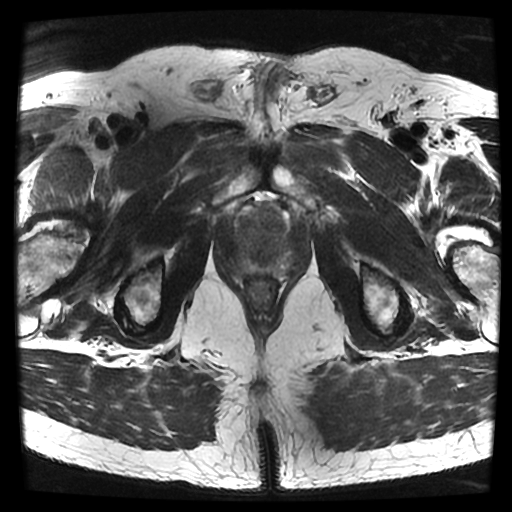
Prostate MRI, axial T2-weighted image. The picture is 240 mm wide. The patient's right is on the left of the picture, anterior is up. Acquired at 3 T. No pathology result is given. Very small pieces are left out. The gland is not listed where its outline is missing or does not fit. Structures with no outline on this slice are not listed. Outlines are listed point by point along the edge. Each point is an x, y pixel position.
The slice passes through the prostate at the apex. Prostate gland: outline 250,199 278,201 295,221 292,251 271,273 251,270 233,247 234,217. No lesion is outlined on this slice.